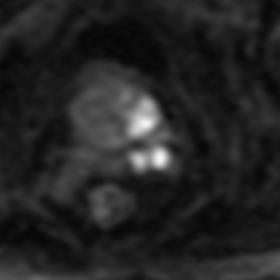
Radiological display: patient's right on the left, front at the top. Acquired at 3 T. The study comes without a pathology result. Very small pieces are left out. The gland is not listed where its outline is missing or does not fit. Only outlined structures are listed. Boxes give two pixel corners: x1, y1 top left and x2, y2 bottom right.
Axial diffusion-weighted MRI of the prostate (b = 1500 s/mm²). Position of the prostate gland: box x1=57 y1=57 x2=193 y2=189. The lesion (left side of the gland, crossing the midline): box x1=112 y1=88 x2=182 y2=178. It takes up about 35% of the gland's cross-section. It is markedly hyperintense to the adjacent prostate tissue.